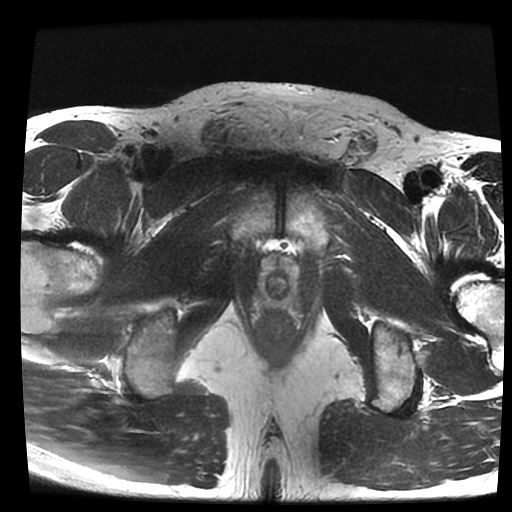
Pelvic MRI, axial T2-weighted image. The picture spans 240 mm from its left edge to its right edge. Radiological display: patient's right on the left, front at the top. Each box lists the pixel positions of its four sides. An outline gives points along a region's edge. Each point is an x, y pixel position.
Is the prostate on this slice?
Yes.
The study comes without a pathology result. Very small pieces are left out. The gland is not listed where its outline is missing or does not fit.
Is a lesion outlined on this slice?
No.
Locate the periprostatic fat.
Outline (267, 236) (287, 236) (288, 238) (297, 238) (306, 242) (308, 248) (304, 254) (254, 252) (253, 242) (259, 238).
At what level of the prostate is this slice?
Apex.
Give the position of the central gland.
Outline (271, 269) (283, 269) (290, 280) (287, 296) (280, 300) (270, 299) (265, 292) (265, 279).
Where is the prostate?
Outline (269, 252) (294, 254) (303, 268) (295, 301) (279, 314) (263, 311) (256, 299) (256, 266).